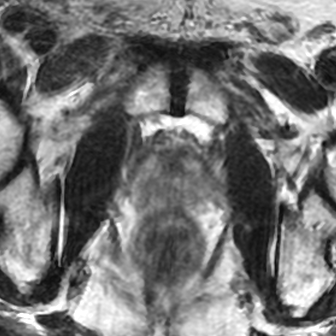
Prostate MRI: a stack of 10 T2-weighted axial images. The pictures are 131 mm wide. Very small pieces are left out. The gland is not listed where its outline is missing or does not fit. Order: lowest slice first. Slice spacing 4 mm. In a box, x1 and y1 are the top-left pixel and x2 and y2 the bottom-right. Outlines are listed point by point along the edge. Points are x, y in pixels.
Picture 1, apex. The periprostatic fat is at box x1=138 y1=109 x2=216 y2=142. The lesion (posterior gland on both sides of the midline): box x1=146 y1=175 x2=194 y2=206.
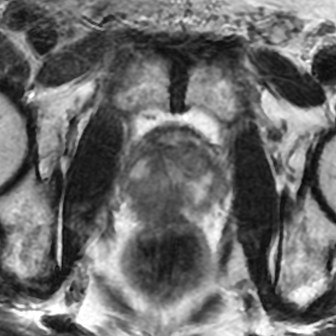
Picture 2, mid-gland. Periprostatic fat: outline 194,103 203,103 223,115 229,142 239,164 238,195 227,223 226,235 216,251 206,244 203,231 226,198 227,184 218,167 209,137 202,132 183,131 169,124 157,128 141,140 115,193 115,214 100,225 102,205 115,173 121,127 127,118 145,107 180,108. The lesion is in the gland on both sides of the midline, in 2 parts on this slice, at box x1=125 y1=185 x2=194 y2=224; box x1=181 y1=141 x2=211 y2=179.
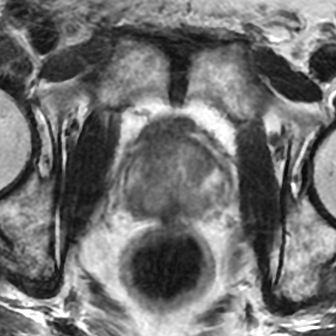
Picture 3, mid-gland. The periprostatic fat is at outline 148,96 161,97 169,103 187,99 208,100 224,112 235,125 244,146 247,175 247,193 242,204 242,221 233,221 223,211 227,193 227,152 223,144 210,128 200,121 184,119 169,113 157,113 141,126 111,173 112,199 115,208 82,227 100,201 100,166 112,150 112,141 117,135 117,122 124,105 139,97. The lesion lies in the gland on both sides of the midline, in 2 parts on this slice: outline 162,118 174,118 179,123 186,145 183,150 164,155 158,170 172,184 205,198 206,205 195,212 151,217 142,214 122,194 121,169; box x1=186 y1=141 x2=212 y2=184.
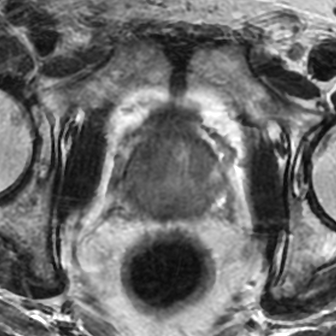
Picture 4, mid-gland. Periprostatic fat: right part outline 142,88 169,88 171,89 170,100 166,103 154,103 119,150 111,166 110,195 114,202 112,214 102,220 95,230 78,242 81,209 87,189 98,177 103,166 103,138 108,125 109,110 126,93; left part outline 187,85 216,90 227,101 240,123 242,170 246,179 248,206 256,233 238,229 227,217 228,203 234,195 236,186 236,161 223,133 206,117 186,108. The lesion lies in the right side of the gland, crossing the midline, in 2 parts on this slice: outline 159,129 170,130 169,181 183,191 204,190 209,200 207,213 188,217 161,215 130,196 124,187 130,154 150,132; box x1=188 y1=136 x2=216 y2=176.
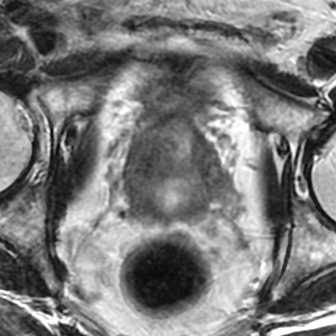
Picture 5. The periprostatic fat lies on both sides: on the right at outline 132,61 145,81 146,102 122,162 122,187 87,249 66,265 63,214 91,151 105,88; on the left at outline 225,68 244,93 262,134 270,224 275,238 270,256 256,254 241,228 236,168 201,123 204,103. The lesion is in the prostate region, across the midline, at box x1=123 y1=124 x2=224 y2=225.
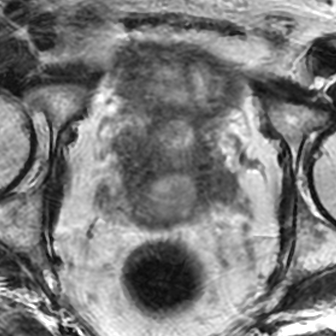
Picture 6. Periprostatic fat: right part outline 105,81 133,109 119,144 121,179 92,227 82,260 64,262 58,223 69,154 88,103; left part box x1=216 y1=85 x2=283 y2=254. The lesion (prostate region, across the midline): box x1=132 y1=162 x2=206 y2=229.
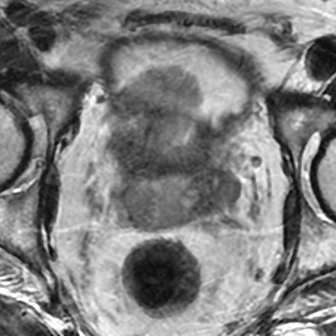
Picture 7. The lesion is in the prostate region, across the midline, at box x1=109 y1=118 x2=236 y2=232.
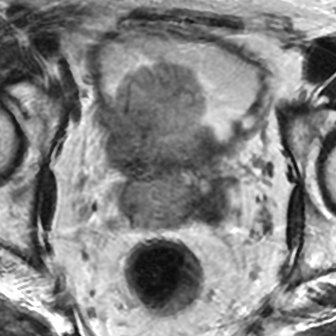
Picture 8. The lesion is in the prostate region, across the midline, at box x1=108 y1=125 x2=235 y2=232.
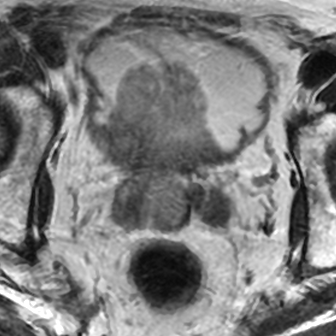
Picture 9. The lesion is in the prostate region, mostly right of the midline, at box x1=100 y1=115 x2=195 y2=236.
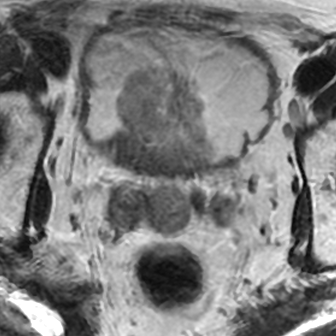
Picture 10. The lesion is in the prostate region, mostly right of the midline, at box x1=105 y1=176 x2=194 y2=239.
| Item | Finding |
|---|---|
| Gland | 45 x 45 x 40 mm (transverse x anteroposterior x craniocaudal), about 45 mL |
| Lesion | prostate region, across the midline; pictures 1 to 10, about 33 mL |